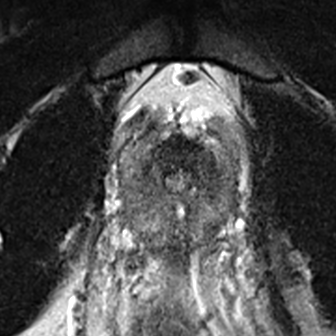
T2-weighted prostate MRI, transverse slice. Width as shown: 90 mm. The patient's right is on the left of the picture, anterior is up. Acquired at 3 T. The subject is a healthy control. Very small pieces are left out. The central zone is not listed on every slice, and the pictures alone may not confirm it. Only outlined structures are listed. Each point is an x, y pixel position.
Findings: The peripheral zone lies on both sides: on the right at (155, 217); on the left at (208, 222). The transition zone (TZ) is at (181, 179). Anterior fibromuscular stroma (AFMS): (177, 144). The transition zone makes up about 25% of the gland's cross-section.